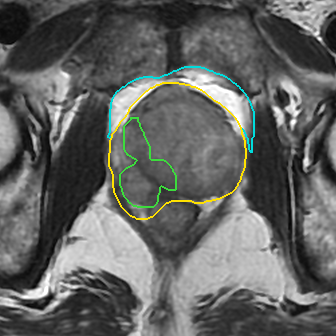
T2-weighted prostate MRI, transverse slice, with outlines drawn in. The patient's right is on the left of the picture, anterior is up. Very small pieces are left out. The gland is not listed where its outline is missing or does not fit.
- Cyan: the periprostatic fat.
- Yellow: the prostate.
- Green: a lesion in the right side of the gland.
Level: mid-gland. Relative to the tissue around it, the lesion is mildly hypointense.